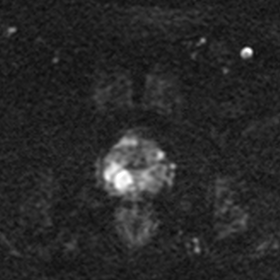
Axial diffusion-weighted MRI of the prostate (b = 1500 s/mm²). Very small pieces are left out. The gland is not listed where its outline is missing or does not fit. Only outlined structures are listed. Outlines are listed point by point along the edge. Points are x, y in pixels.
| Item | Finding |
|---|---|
| Prostate | outline (130, 126) (143, 126) (150, 130) (170, 148) (177, 160) (177, 175) (170, 188) (159, 199) (121, 201) (97, 189) (94, 176) (97, 155) |
| Lesion | right posterior gland; outline (112, 159) (118, 159) (127, 165) (136, 176) (136, 185) (129, 188) (126, 194) (112, 189) (100, 177) (104, 165); markedly hyperintense to the adjacent tissue |